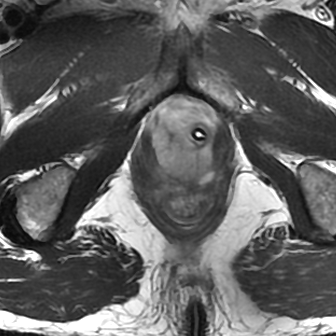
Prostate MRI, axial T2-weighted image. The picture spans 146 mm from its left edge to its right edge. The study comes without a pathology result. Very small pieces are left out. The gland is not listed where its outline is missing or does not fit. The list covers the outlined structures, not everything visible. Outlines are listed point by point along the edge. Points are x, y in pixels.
- Level: apex.
- Prostate: outline 170,92 208,98 233,127 231,175 204,193 164,197 147,187 139,168 144,120 152,104.
- The lesion lies in the gland on both sides of the midline: outline 176,98 204,101 219,118 215,177 195,185 167,178 153,151 151,113 162,100. Size on this slice: 41 x 30 mm. It takes up about 65% of the gland's cross-section.